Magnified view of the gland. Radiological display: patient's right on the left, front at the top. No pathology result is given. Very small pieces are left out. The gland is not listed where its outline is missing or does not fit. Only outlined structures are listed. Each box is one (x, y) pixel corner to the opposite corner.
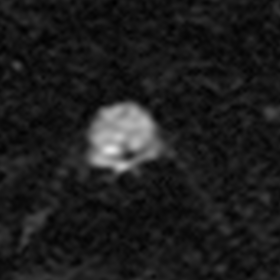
DWI of the prostate at b = 1500 s/mm², axial slice. Prostate gland: box (81, 92) to (169, 177). The lesion (gland on both sides of the midline): box (90, 105) to (156, 161). It occupies about 50% of the gland on this slice.